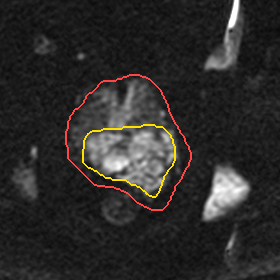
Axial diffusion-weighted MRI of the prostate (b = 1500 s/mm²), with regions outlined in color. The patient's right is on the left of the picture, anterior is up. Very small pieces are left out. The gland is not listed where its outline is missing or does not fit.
Outlines: The red line outlines the prostate gland. Yellow: a lesion in the gland on both sides of the midline.
Relative to the tissue around it, the lesion is markedly hyperintense.